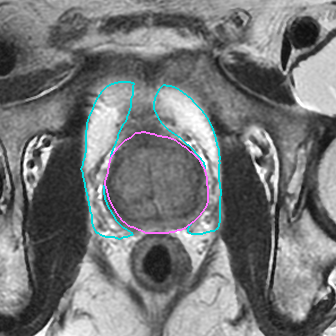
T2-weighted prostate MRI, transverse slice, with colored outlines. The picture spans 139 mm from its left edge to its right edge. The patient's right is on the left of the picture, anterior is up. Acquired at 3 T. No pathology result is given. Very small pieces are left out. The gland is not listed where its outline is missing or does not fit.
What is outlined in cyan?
The periprostatic adipose tissue.
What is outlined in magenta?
The prostate gland.
This slice is at the mid-gland. On this slice the prostate is 42 mm wide and 41 mm front to back.